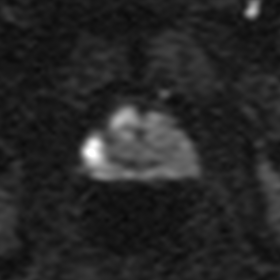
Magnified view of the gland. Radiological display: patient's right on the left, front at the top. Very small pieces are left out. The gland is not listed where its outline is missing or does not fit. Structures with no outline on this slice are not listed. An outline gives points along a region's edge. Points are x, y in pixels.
Findings: Axial diffusion-weighted MRI of the prostate (b = 1500 s/mm²). Prostate: outline 118,101 179,116 196,141 199,176 125,188 83,183 75,175 71,148 83,128. The lesion (right side of the gland): outline 118,105 130,105 138,109 143,114 143,128 141,131 106,131 108,172 87,172 79,164 79,147 86,136 105,130 106,116. It is markedly hyperintense to the adjacent prostate tissue.